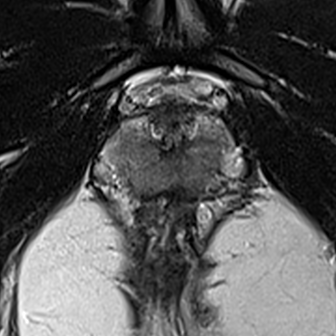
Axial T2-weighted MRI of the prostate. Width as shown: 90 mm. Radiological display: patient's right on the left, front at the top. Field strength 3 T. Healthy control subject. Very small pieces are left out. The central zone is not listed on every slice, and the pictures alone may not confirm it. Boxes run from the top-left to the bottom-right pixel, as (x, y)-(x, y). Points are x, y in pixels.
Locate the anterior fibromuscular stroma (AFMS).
Box (152, 105)-(195, 118).
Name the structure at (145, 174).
The peripheral zone (PZ).